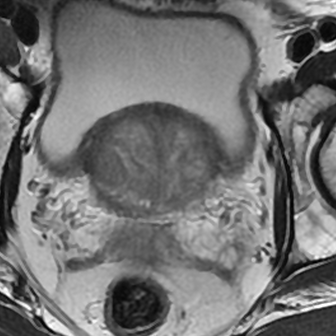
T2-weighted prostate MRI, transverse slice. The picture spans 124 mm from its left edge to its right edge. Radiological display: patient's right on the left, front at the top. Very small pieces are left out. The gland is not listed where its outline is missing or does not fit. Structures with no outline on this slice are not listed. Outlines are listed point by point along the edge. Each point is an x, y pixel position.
- This slice is at the base.
- The prostate gland is at outline 144,102 194,114 220,156 210,197 167,220 113,215 84,173 85,149 97,126.
- The lesion is in the right side of the gland, at outline 101,142 115,144 123,154 127,173 118,186 107,186 91,173 91,154. It measures 17 x 13 mm. It is mildly hypointense to the adjacent prostate tissue.
- On this slice the prostate is 49 mm wide and 42 mm front to back.